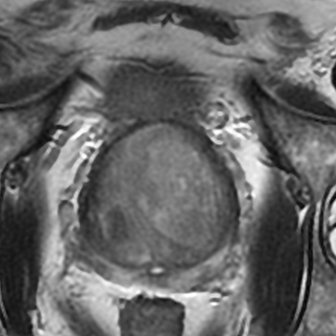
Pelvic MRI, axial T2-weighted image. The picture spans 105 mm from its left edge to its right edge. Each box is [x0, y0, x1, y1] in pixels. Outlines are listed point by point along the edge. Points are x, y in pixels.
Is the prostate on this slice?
Yes.
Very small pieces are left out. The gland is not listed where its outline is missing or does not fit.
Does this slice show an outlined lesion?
No.
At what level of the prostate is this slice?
Mid-gland.
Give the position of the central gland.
(159, 197).
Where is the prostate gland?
(162, 209).